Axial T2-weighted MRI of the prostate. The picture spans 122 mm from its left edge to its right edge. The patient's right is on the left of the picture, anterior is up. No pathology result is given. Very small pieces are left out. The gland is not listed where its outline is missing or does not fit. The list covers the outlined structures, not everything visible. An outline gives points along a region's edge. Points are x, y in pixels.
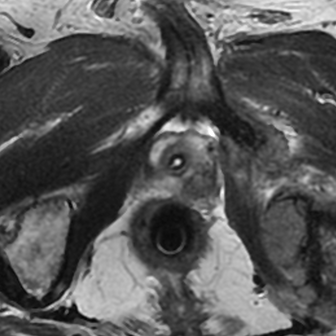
Level: apex. Prostate: outline 174,135 194,138 208,157 185,179 158,176 145,162 154,142. Position of the periprostatic adipose tissue: outline 175,116 183,116 189,121 207,117 218,125 219,135 212,138 191,130 184,130 168,131 155,136 163,125. It is outlined anterior to the prostate, on both sides of the midline, more on the left. In the midline the fat in front of the gland is 6 mm thick. No lesion is outlined on this slice.